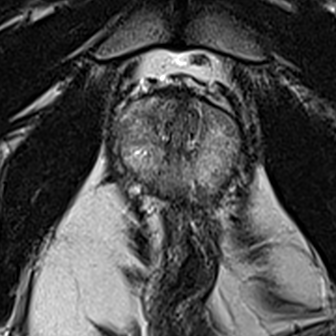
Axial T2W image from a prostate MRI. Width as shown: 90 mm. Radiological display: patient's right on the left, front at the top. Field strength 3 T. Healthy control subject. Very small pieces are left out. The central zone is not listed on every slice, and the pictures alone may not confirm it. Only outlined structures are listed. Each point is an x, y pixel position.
Findings: The peripheral zone lies on both sides: on the right at (136, 145); on the left at (216, 163). The transition zone is at (179, 128). The anterior fibromuscular stroma (AFMS) is at (180, 97). The gland measures 33 mm transverse by 29 mm anteroposterior on this slice. The peripheral zone has higher T2 signal than the transition zone.